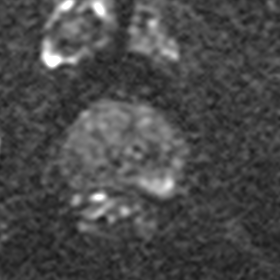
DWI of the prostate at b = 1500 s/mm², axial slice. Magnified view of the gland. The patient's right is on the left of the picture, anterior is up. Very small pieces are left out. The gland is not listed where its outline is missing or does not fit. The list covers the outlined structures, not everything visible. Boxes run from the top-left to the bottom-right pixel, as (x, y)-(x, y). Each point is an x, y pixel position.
Findings: Position of the prostate: box (59, 96)-(188, 206). The lesion is in the left posterior gland, at (154, 185). It is hyperintense to the adjacent prostate tissue.